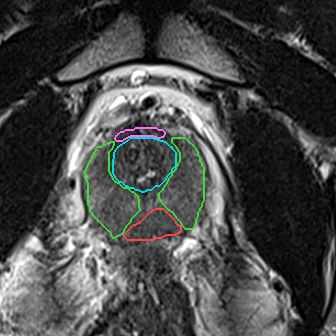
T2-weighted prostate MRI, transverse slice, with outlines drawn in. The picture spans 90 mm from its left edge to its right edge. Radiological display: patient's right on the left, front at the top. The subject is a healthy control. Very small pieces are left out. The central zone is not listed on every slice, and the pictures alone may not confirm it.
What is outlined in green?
The peripheral zone.
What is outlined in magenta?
The anterior fibromuscular stroma (AFMS).
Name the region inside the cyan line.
The transition zone (TZ).